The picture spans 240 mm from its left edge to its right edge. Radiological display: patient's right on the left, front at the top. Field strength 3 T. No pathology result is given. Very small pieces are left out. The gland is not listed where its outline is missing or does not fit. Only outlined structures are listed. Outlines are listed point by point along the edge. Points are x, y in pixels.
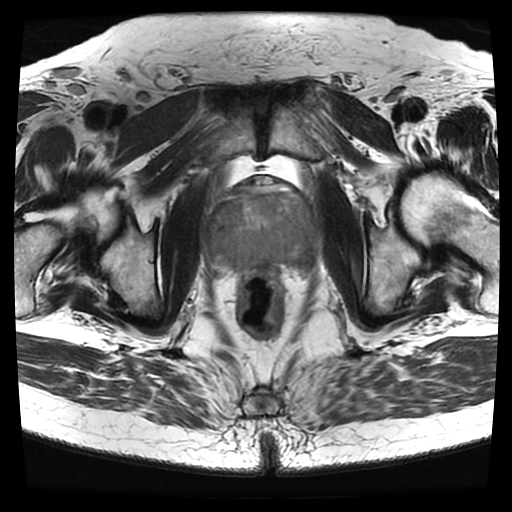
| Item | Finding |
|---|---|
| Study | Axial T2W image from a prostate MRI |
| Prostate | outline 284,189 308,199 317,217 320,252 315,267 234,277 215,274 203,244 213,203 249,191 |
| Periprostatic fat | outline 241,151 259,159 278,156 303,163 306,189 265,175 244,181 228,194 217,194 209,175 227,154; anterior to the gland; 8 mm thick in the anterior midline; 0.3 times the gland's area |
| Lesion | gland on both sides of the midline; outline 289,195 309,209 317,244 313,260 301,266 271,264 242,272 220,254 212,256 211,221 222,201 239,203 258,227 285,215; 52 x 34 mm; about 65% of the gland's cross-section |
| Gland size | 55 x 41 mm (transverse x anteroposterior) |